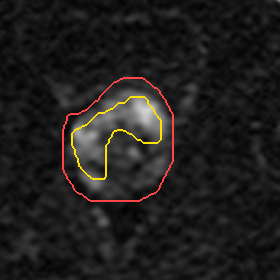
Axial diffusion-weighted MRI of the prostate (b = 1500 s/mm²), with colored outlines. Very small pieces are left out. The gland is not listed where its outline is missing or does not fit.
Red: the prostate. Outlined in yellow: a lesion in the gland on both sides of the midline.
Relative to the tissue around it, the lesion is markedly hyperintense.